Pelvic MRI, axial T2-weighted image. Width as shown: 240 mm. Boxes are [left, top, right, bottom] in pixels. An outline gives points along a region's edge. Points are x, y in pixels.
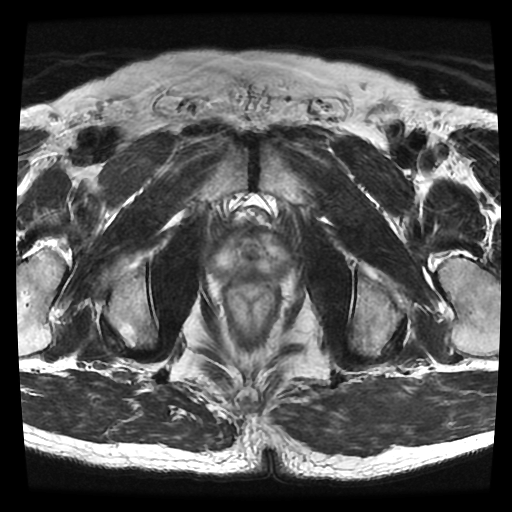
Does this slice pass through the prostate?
Yes.
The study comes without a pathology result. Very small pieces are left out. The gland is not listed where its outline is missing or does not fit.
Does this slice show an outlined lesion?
Yes, one.
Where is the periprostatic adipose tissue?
Outline 248,191 275,194 279,219 270,225 241,222 236,214 226,220 218,209 221,202 228,196.
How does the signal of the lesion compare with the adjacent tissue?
Hypointense.
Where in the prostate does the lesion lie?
In the posterior gland on both sides of the midline.
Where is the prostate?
Outline 238,228 276,234 292,255 292,273 273,283 252,285 231,285 219,278 212,261 226,233.
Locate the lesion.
Outline 285,259 290,260 290,270 282,276 272,280 234,283 223,278 223,271 241,265 253,266 260,271 265,272 274,264 284,261.
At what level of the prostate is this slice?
Apex.